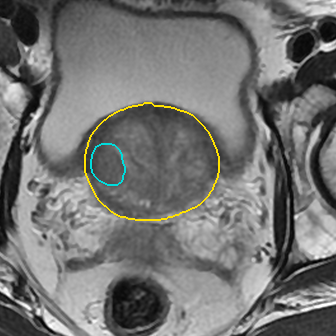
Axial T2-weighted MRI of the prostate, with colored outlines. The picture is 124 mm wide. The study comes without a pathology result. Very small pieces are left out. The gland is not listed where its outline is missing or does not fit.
Yellow: the prostate. Cyan: a lesion in the right side of the gland.
Level: base. Relative to the tissue around it, the lesion is mildly hypointense. On this slice the prostate is 49 mm wide and 42 mm front to back.